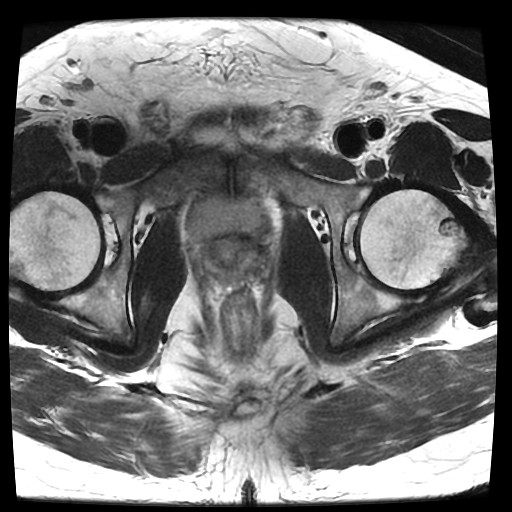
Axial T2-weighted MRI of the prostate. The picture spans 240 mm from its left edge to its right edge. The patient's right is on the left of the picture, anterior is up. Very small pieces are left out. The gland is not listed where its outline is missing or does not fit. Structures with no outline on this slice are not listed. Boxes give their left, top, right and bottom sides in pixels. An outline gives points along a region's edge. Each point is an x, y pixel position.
Level: mid-gland. Position of the prostate: box left=186, top=194, right=280, bottom=293. Periprostatic adipose tissue, in 2 parts: outline (192, 189) (200, 190) (200, 196) (197, 197) (187, 208) (184, 226) (195, 243) (196, 251) (192, 257) (190, 265) (186, 265) (182, 257) (179, 238) (173, 220) (177, 203); outline (269, 196) (281, 198) (284, 206) (285, 229) (279, 242) (274, 237) (273, 211) (267, 205). It lies on both sides of the gland. Its area is about 0.2 times that of the gland on this slice. The lesion lies in the gland on both sides of the midline, in 2 parts on this slice: box left=186, top=194, right=271, bottom=243; box left=235, top=245, right=273, bottom=285. It occupies about 60% of the gland on this slice.